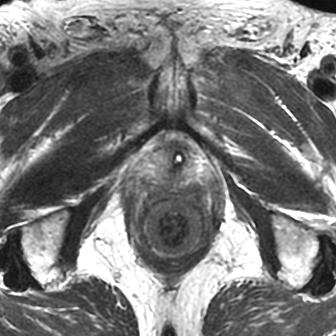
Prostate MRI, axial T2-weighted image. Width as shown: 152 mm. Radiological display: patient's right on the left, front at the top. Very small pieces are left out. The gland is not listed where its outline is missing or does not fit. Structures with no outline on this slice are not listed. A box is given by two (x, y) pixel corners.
- Level: apex.
- Position of the prostate gland: box (142, 144)-(206, 186).
- No lesion is outlined on this slice.